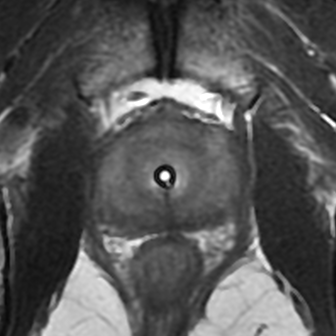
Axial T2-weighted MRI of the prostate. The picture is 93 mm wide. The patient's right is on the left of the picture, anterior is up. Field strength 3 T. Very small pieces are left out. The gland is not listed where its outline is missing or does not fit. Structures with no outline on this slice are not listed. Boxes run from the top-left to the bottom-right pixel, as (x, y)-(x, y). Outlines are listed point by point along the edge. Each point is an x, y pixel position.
Findings: Level: mid-gland. Prostate: box (86, 110)-(247, 239). Central gland: box (120, 129)-(213, 208). The periprostatic fat is at outline (172, 74) (198, 76) (230, 98) (241, 110) (239, 130) (227, 132) (205, 115) (173, 100) (157, 100) (101, 137) (90, 134) (86, 116) (90, 93) (144, 76). It lies anterior to the gland. Fat-to-gland area ratio on this slice: about 0.3. The lesion lies in the right peripheral zone: box (93, 137)-(144, 229). Size on this slice: 26 x 14 mm. The gland measures 45 mm transverse by 36 mm anteroposterior on this slice. About 35% of the gland's area here is central gland.